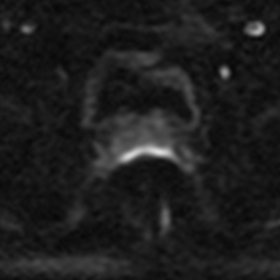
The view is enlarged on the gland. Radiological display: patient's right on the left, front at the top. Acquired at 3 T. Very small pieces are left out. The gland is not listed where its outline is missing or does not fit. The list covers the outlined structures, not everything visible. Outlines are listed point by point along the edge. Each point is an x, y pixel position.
{"study": "DWI of the prostate at b = 1500 s/mm², axial slice", "prostate": "outline (151, 107) (175, 113) (197, 149) (199, 169) (194, 174) (181, 174) (163, 161) (150, 161) (109, 180) (97, 179) (92, 174) (92, 162) (97, 141) (109, 120) (119, 110)", "lesion": "none outlined"}